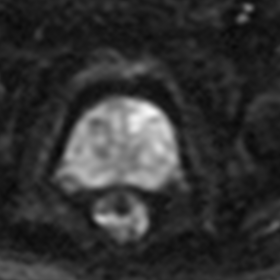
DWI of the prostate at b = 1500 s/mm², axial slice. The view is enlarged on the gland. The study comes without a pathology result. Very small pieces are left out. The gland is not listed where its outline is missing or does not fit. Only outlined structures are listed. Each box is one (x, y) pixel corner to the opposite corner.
The prostate is at box (54, 90) to (187, 198). This slice has no outlined lesion.